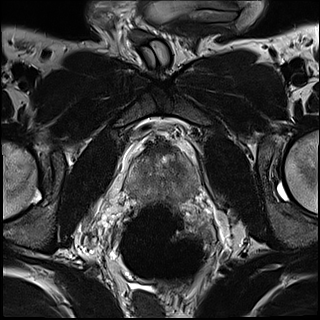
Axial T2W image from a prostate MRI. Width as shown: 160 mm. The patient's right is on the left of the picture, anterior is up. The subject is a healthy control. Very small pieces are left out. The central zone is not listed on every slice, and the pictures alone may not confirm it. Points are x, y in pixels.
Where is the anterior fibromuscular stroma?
(156, 150).
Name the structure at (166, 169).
The transition zone.
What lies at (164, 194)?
The central zone (CZ).
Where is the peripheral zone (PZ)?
(142, 186); (186, 189).